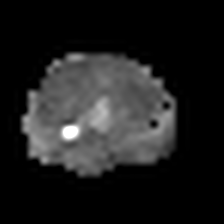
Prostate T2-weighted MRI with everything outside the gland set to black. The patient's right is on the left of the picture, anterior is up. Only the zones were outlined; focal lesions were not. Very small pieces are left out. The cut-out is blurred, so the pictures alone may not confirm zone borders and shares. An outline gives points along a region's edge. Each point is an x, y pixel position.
Picture 1. Position of the peripheral zone: outline 30,93 40,99 41,112 62,133 80,140 135,139 156,125 173,99 175,150 154,164 117,165 93,177 80,176 62,165 43,164 29,156 28,139 22,129.
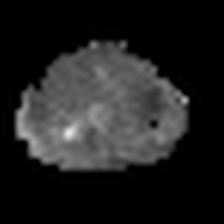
Picture 2. The peripheral zone is at outline 166,80 187,98 188,129 175,150 154,164 135,164 124,170 62,170 30,157 27,143 17,138 16,112 26,92 39,104 56,139 142,139 163,111.
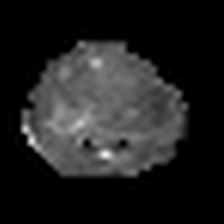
Picture 3. Position of the peripheral zone: outline 166,85 175,86 187,104 188,135 177,143 175,156 167,164 154,165 136,176 61,176 29,144 22,129 23,111 36,109 56,133 68,139 91,146 123,145 142,139 156,125.
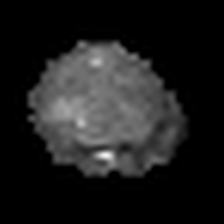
Picture 4. Peripheral zone: outline 172,93 188,119 187,138 167,164 154,165 142,176 129,177 112,171 106,176 92,177 74,165 55,163 30,118 38,116 56,133 69,134 93,145 119,146 129,140 147,139 169,112.
Summary: About 65% of the outlined gland is central gland.